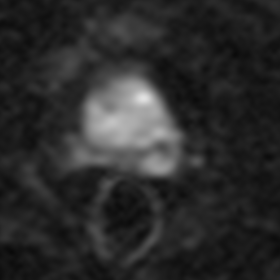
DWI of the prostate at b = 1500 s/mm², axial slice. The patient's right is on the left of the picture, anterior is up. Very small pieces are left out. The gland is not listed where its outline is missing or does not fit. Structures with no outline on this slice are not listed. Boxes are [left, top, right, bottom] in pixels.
- Prostate gland: box [71, 67, 176, 159].
- The lesion (gland on both sides of the midline, in 2 parts on this slice): box [84, 102, 119, 141]; box [128, 80, 154, 119]. It takes up about 25% of the gland's cross-section. It is hyperintense to the adjacent prostate tissue.